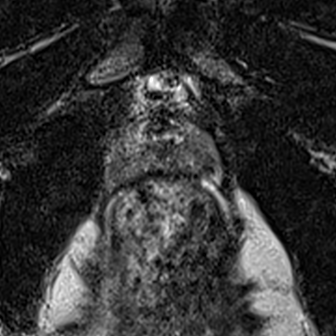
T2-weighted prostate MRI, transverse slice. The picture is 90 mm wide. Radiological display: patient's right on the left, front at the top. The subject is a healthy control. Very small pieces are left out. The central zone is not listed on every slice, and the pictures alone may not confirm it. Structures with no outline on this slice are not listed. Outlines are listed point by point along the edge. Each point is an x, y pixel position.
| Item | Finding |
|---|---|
| Peripheral zone (PZ) | outline (185, 119) (214, 145) (217, 169) (210, 172) (150, 171) (125, 182) (113, 178) (110, 171) (113, 151) (128, 130) (142, 121) (143, 132) (151, 145) (162, 155) (173, 158) (184, 147) (182, 123) |
| Anterior fibromuscular stroma | outline (158, 114) (171, 117) (179, 128) (173, 131) (144, 131) |